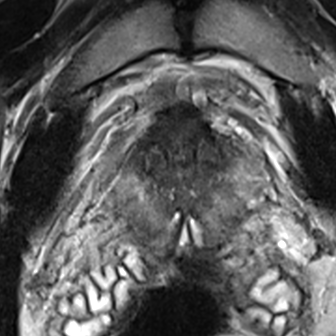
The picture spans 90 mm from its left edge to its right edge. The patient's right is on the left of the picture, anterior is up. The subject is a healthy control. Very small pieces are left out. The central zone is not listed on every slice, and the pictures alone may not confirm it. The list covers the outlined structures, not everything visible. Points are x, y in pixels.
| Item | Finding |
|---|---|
| Study | Prostate MRI, axial T2-weighted image |
| Peripheral zone | right (132, 193); left (236, 194) |
| Transition zone | (182, 145) |
| Central zone (CZ) | (186, 192) |
| Transition zone share | about 30% of the gland's area |
| Peripheral zone signal | hyperintense to the transition zone |